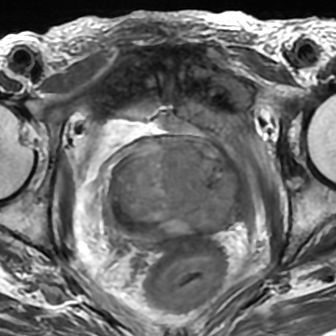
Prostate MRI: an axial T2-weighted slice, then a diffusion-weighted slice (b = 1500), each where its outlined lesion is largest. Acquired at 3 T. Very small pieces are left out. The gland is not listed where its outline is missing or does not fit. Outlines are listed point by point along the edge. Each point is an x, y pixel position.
T2: lesion at outline (188, 136) (217, 141) (242, 174) (240, 212) (219, 235) (201, 235) (177, 219) (162, 198) (160, 154).
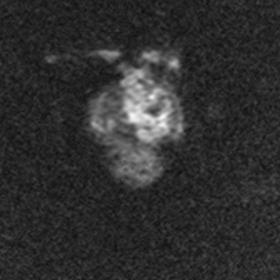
DWI: lesion at outline (127, 70) (146, 72) (167, 93) (180, 114) (180, 128) (173, 140) (137, 139) (130, 132) (125, 103) (120, 95) (120, 80).
The lesion outlined on T2 is in the left side of the gland, crossing the midline. The lesion outlined on DWI is in the left side of the gland, crossing the midline. It is mildly hypointense on T2 and markedly hyperintense on DWI.